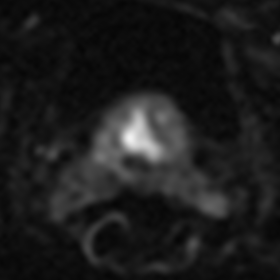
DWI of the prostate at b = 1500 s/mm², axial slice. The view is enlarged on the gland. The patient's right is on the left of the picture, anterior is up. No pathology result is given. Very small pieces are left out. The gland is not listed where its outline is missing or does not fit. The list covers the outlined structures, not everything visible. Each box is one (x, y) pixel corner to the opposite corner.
Findings: Position of the prostate gland: box (89, 83) to (193, 188). The lesion is in the gland on both sides of the midline, at box (120, 106) to (165, 165). It is markedly hyperintense to the adjacent prostate tissue.